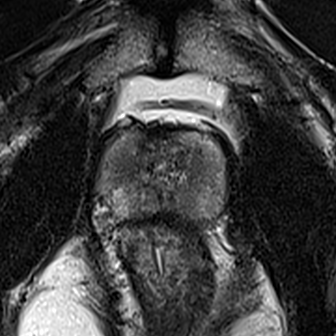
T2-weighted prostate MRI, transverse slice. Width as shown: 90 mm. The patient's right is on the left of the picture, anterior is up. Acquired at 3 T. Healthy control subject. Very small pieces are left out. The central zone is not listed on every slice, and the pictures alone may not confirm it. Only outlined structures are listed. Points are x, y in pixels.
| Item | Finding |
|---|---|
| Peripheral zone (PZ) | right (122, 189); left (207, 191) |
| Transition zone | (169, 163) |
| Anterior fibromuscular stroma (AFMS) | (154, 133) |
| Transition zone share | about 25% of the gland's area |